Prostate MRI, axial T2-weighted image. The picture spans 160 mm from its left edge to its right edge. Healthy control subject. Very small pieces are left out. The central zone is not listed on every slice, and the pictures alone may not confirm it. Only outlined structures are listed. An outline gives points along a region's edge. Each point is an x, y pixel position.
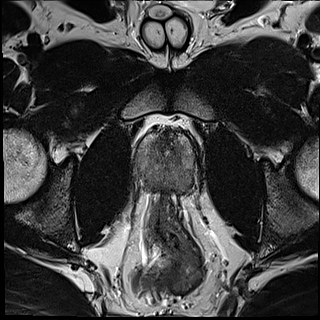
{"peripheral zone": "right outline 150,135 157,136 151,144 147,155 150,161 155,166 160,168 165,174 164,180 161,181 154,189 151,189 141,178 135,163 137,148 141,142; left outline 180,135 188,137 196,160 195,184 188,191 173,180 173,173 182,167 187,158 185,149 179,141", "transition zone (TZ)": "outline 156,138 180,143 187,152 186,163 179,169 166,169 151,162 147,150", "anterior fibromuscular stroma": "outline 160,130 173,130 176,134 176,139 168,139 165,137 161,138 157,136 157,131", "gland size": "31 x 31 mm (transverse x anteroposterior)"}